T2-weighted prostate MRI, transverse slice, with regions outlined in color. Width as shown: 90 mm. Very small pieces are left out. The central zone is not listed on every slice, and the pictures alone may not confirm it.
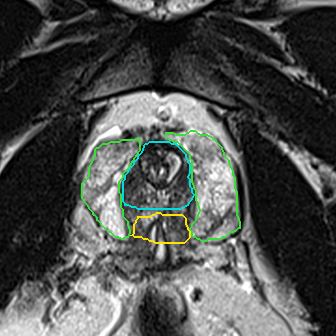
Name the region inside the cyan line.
The transition zone.
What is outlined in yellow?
The central zone (CZ).
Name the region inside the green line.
The peripheral zone.
The gland measures 43 mm transverse by 31 mm anteroposterior on this slice. The peripheral zone is hyperintense to the transition zone.